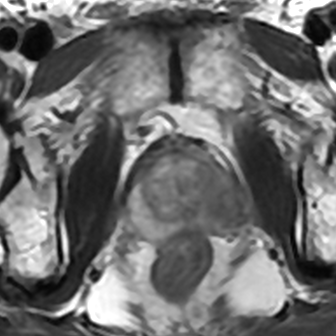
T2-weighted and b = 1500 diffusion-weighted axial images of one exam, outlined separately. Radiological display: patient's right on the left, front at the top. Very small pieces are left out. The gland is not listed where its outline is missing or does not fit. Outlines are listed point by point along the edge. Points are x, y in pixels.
T2: lesion at outline (214, 163) (222, 163) (243, 191) (246, 222) (241, 226) (217, 227) (202, 211).
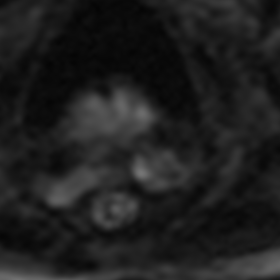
DWI: lesion at outline (94, 69) (133, 69) (146, 78) (158, 113) (158, 130) (150, 138) (87, 139) (69, 145) (53, 124) (53, 103) (70, 81).
The lesion outlined on T2 is in the left peripheral zone. The lesion outlined on DWI is in the prostate region, mostly right of the midline.